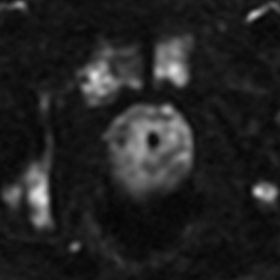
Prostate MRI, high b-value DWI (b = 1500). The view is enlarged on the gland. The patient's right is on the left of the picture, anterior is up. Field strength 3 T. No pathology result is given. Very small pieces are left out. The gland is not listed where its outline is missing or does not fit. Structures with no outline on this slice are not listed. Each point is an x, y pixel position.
- The lesion lies in the prostate region, across the midline: (136, 173).